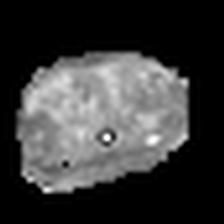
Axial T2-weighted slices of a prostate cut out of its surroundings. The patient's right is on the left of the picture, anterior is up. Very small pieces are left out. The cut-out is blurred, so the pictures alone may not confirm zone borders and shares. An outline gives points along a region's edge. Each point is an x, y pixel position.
Picture 1. The central gland is at outline (87, 51) (139, 51) (176, 68) (190, 86) (188, 117) (177, 134) (60, 167) (28, 156) (15, 135) (22, 90) (39, 68).
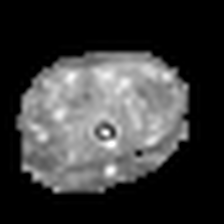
Picture 2. Central gland: outline (87, 51) (161, 57) (189, 85) (189, 112) (154, 152) (78, 168) (34, 162) (15, 125) (21, 96) (44, 67).
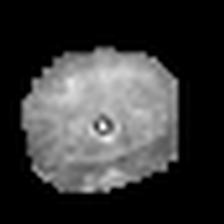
Picture 3. The central gland is at outline (97, 46) (144, 51) (178, 79) (179, 132) (129, 162) (55, 167) (21, 128) (21, 101) (56, 56).
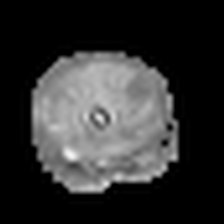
Picture 4. Position of the central gland: outline (76, 51) (123, 51) (168, 80) (174, 120) (156, 162) (132, 173) (73, 173) (32, 129) (37, 79).
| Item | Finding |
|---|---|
| Central gland | about 80% of the outlined gland |